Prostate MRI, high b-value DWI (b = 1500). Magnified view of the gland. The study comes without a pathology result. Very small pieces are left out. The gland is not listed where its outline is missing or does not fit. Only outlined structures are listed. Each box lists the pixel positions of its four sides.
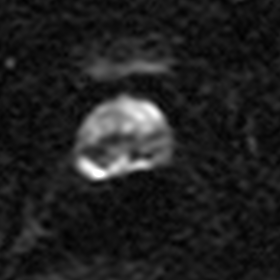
- The prostate gland is at box left=61, top=83, right=178, bottom=196.
- The lesion (gland on both sides of the midline, in 2 parts on this slice): box left=74, top=151, right=152, bottom=180; box left=81, top=102, right=165, bottom=135. It takes up about 35% of the gland's cross-section. Relative to the tissue around it, it is markedly hyperintense.